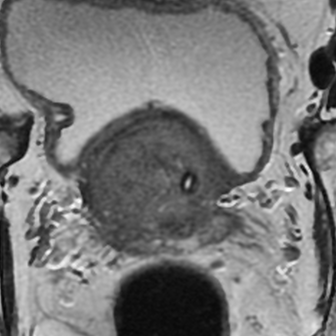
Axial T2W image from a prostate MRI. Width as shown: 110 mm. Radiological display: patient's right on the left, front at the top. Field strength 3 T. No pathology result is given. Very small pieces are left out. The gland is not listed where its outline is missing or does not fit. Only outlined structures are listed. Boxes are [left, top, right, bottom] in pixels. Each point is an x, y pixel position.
This slice is at the base. Position of the prostate: box [84, 110, 206, 237]. Position of the central gland: (150, 177). No lesion is outlined on this slice. The gland measures 40 mm transverse by 42 mm anteroposterior on this slice.